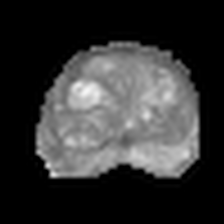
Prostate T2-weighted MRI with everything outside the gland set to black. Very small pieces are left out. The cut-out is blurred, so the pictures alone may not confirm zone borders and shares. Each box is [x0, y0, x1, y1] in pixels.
Picture 1. The central gland is at box [41, 42, 199, 151].
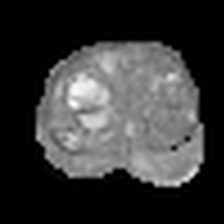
Picture 2. The central gland is at box [46, 42, 199, 151].
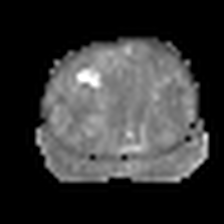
Picture 3. Position of the central gland: box [40, 37, 199, 160].
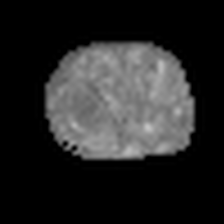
Picture 4. Position of the central gland: box [45, 42, 195, 151].
The central gland accounts for about 75% of the outlined gland volume. The peripheral zone accounts for about 25% of the outlined gland volume.